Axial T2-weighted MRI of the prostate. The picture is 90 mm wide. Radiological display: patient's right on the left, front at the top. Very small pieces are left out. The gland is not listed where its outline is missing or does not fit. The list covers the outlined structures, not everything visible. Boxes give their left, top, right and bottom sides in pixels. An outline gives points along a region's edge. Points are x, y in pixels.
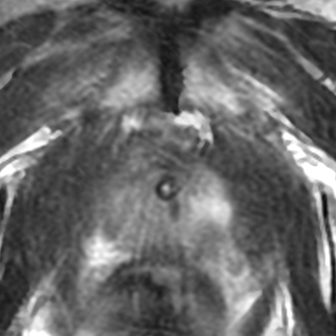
{"prostate gland": "box left=93, top=132, right=245, bottom=266", "periprostatic fat": "outline (136, 104) (203, 112) (215, 125) (215, 138) (203, 140) (191, 130) (148, 130) (127, 147) (112, 147) (117, 118); anterior to the gland; 6 mm thick in the anterior midline", "lesion": "right side of the gland; box left=100, top=149, right=152, bottom=244; 27 x 12 mm", "gland size": "41 x 36 mm (transverse x anteroposterior)"}